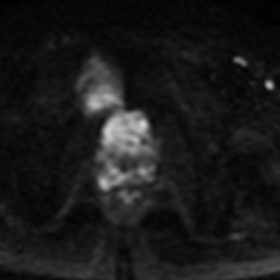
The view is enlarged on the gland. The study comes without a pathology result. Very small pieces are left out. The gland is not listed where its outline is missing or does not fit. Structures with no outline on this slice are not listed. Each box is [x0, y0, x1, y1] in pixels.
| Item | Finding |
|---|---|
| Study | Prostate MRI, high b-value DWI (b = 1500) |
| Prostate gland | box [87, 101, 160, 196] |
| Lesion | right anterior gland, crossing the midline; box [94, 106, 151, 156]; about 35% of the gland's cross-section; markedly hyperintense to the adjacent tissue |